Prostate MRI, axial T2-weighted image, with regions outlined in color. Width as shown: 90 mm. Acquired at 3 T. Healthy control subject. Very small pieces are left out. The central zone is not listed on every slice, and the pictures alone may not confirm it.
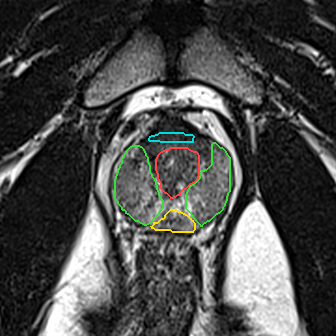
Outlined in cyan: the anterior fibromuscular stroma (AFMS). The yellow line outlines the central zone (CZ). Green: the peripheral zone (PZ). Red: the transition zone (TZ).
About 20% of the gland's area here is transition zone. The peripheral zone is hyperintense to the transition zone.